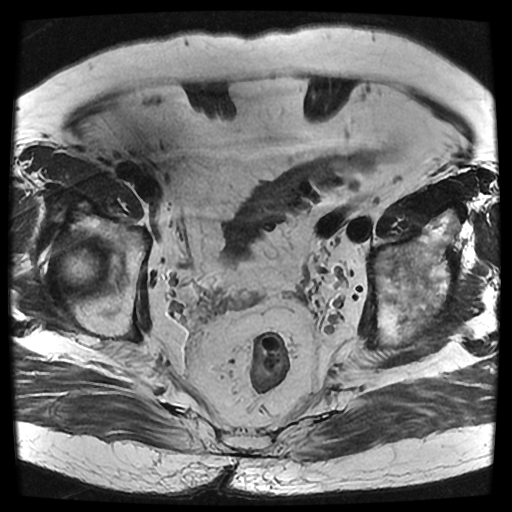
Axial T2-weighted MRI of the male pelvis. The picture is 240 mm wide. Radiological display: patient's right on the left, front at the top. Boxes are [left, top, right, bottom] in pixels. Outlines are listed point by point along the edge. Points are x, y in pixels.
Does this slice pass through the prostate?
The prostate is not on this slice. The slice is superior to the prostate base.